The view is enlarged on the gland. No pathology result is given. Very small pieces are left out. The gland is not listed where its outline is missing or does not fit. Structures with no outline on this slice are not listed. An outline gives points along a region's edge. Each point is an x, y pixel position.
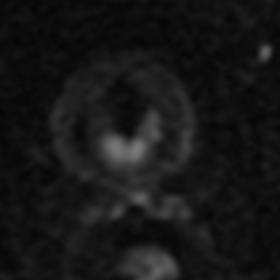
Findings: Axial diffusion-weighted MRI of the prostate (b = 1500 s/mm²). The lesion lies in the prostate region, across the midline: outline 141,102 157,102 164,111 164,140 155,162 135,179 95,175 79,151 83,130 92,121 122,128.